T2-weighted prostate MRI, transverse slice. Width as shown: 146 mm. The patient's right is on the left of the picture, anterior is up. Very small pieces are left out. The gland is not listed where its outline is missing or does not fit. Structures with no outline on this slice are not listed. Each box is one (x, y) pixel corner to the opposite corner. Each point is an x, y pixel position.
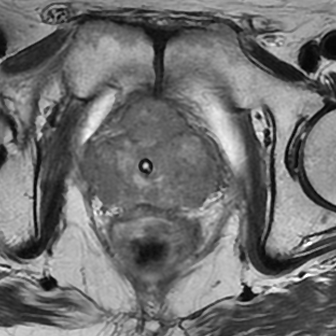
This slice is at the mid-gland. The prostate is at box (74, 91) to (235, 219). Periprostatic adipose tissue, in 2 parts: (104, 97); (198, 89). It is outlined on both sides of the prostate. The lesion is in the gland on both sides of the midline, in 3 parts on this slice, at box (80, 139) to (121, 207); box (119, 94) to (189, 148); box (177, 157) to (219, 206). It takes up about 45% of the gland's cross-section. Relative to the tissue around it, it is mildly hypointense.